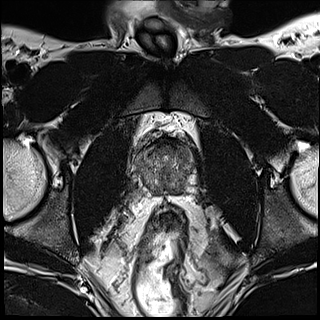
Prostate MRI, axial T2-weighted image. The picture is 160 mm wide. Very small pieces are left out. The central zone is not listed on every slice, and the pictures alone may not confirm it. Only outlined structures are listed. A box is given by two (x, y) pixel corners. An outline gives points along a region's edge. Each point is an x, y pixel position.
Position of the peripheral zone: outline (178, 145) (188, 146) (192, 154) (192, 175) (188, 184) (180, 193) (155, 194) (135, 167) (135, 157) (139, 152) (144, 151) (144, 162) (154, 175) (158, 177) (171, 177) (180, 169) (183, 162) (183, 155). The transition zone is at box (144, 144)-(181, 169). Central zone (CZ): outline (182, 159) (183, 163) (180, 170) (171, 177) (153, 175) (144, 161) (158, 168) (174, 169). Anterior fibromuscular stroma: outline (158, 140) (176, 140) (179, 141) (180, 145) (174, 145) (169, 143) (161, 143) (158, 145) (152, 145) (148, 147) (153, 142). The gland measures 29 mm transverse by 27 mm anteroposterior on this slice.